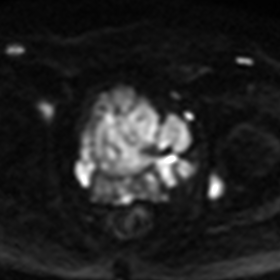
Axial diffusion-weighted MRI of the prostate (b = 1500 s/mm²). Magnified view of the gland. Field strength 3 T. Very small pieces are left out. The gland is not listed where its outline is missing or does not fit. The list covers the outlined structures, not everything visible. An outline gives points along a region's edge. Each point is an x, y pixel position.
The prostate is at outline 106,85 134,85 157,92 179,104 198,121 203,131 203,165 198,179 181,201 158,210 99,208 87,203 73,189 70,145 80,113 87,100. The lesion (gland on both sides of the midline): outline 132,97 148,101 162,117 173,113 191,123 193,144 183,151 167,151 167,160 143,177 101,177 89,157 92,123 97,116 120,111. It occupies about 40% of the gland on this slice. Relative to the tissue around it, it is markedly hyperintense.